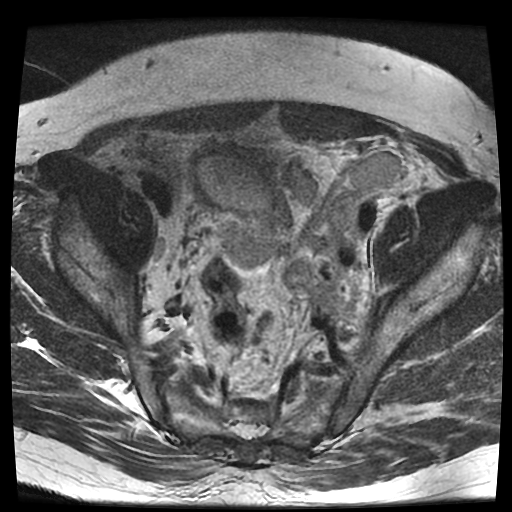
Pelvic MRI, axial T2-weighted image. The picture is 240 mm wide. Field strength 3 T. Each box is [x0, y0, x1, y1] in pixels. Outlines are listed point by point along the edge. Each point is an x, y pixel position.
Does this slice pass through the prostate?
No. The slice lies above the base of the gland.